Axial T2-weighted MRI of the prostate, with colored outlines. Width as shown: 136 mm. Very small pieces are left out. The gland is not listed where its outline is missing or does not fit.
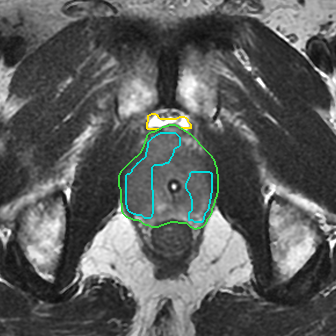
Outlines: The yellow line outlines the periprostatic fat. The green line outlines the prostate gland. The cyan line outlines a lesion in the gland on both sides of the midline, in 2 parts on this slice.
This slice is at the apex. The gland measures 39 mm transverse by 41 mm anteroposterior on this slice.